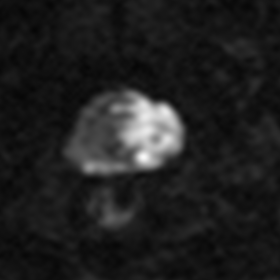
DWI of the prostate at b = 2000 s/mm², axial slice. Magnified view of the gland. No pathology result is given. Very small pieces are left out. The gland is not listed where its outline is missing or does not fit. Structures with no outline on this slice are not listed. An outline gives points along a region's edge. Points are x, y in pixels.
Prostate: outline 110,81 144,81 186,108 193,119 193,146 178,172 162,180 137,176 110,184 65,175 57,156 61,123 87,92. The lesion is in the left side of the gland, at outline 128,92 156,96 175,112 182,126 182,149 168,164 151,169 127,167 123,149 116,142 116,117 112,107. It occupies about 35% of the gland on this slice. It is markedly hyperintense to the adjacent prostate tissue.